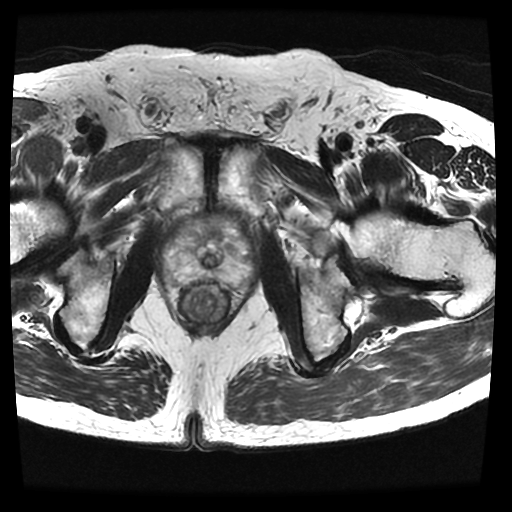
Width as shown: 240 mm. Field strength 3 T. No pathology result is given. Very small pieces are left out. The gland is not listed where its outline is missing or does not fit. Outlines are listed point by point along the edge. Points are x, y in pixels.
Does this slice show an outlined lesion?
No.
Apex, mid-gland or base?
Apex.
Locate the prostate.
Outline 211,209 242,221 259,254 259,276 242,289 203,285 171,290 157,267 159,239 180,219.
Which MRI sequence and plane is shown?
T2-weighted prostate MRI, transverse slice.